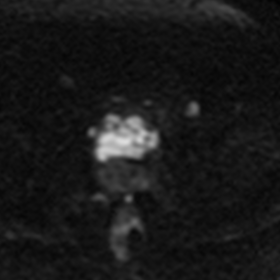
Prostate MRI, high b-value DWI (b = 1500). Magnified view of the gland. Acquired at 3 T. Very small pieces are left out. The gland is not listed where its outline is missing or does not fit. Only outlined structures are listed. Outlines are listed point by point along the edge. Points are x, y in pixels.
Prostate gland: outline 106,128 116,132 153,128 160,133 160,146 153,155 153,166 160,181 160,191 155,196 131,196 111,204 94,189 91,181 94,140. The lesion lies in the anterior gland on both sides of the midline: outline 106,128 122,134 132,128 153,128 160,133 160,146 148,158 114,157 94,163 94,140. It occupies about 40% of the gland on this slice. Relative to the tissue around it, it is markedly hyperintense.